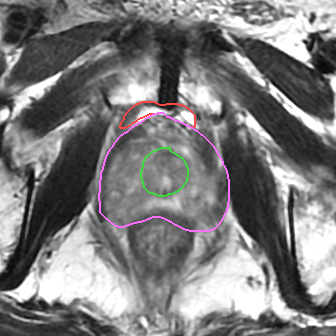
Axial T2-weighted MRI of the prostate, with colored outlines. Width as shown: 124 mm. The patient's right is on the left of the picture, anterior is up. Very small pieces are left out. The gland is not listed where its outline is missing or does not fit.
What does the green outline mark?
The central gland.
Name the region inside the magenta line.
The prostate gland.
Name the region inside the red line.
The periprostatic fat.